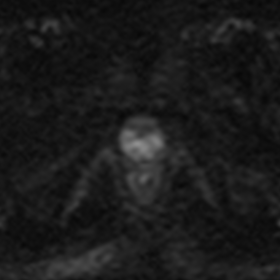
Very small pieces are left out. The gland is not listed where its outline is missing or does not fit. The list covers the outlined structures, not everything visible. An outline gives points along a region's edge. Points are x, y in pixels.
Findings: DWI of the prostate at b = 1500 s/mm², axial slice. Prostate: outline 128,115 155,115 162,122 167,132 167,152 161,161 140,164 119,152 119,129. No lesion is outlined on this slice.